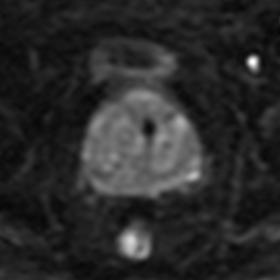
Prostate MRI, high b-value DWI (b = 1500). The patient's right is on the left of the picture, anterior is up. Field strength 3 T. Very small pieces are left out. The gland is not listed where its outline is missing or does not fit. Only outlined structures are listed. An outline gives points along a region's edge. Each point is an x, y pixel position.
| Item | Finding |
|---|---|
| Prostate gland | outline (124, 84) (167, 91) (202, 135) (211, 160) (211, 183) (198, 196) (173, 206) (141, 206) (94, 189) (84, 158) (84, 120) (106, 88) |
| Lesion | none outlined |